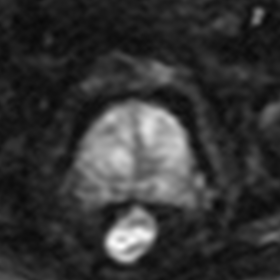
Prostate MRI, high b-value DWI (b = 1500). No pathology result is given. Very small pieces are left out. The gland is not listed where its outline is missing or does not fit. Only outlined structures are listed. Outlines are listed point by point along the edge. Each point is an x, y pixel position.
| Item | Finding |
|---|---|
| Prostate gland | outline 143,91 166,99 186,116 204,181 199,202 188,210 76,202 68,188 68,152 79,129 112,99 |
| Lesion | none outlined |